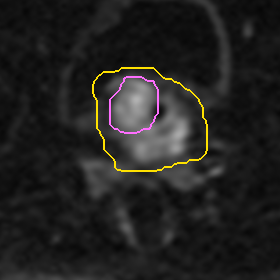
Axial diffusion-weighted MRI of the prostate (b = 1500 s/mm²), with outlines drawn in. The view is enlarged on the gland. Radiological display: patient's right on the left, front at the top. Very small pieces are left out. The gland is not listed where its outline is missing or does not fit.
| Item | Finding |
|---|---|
| Yellow | prostate |
| Magenta | a lesion in the right side of the gland |
Relative to the tissue around it, the lesion is hyperintense.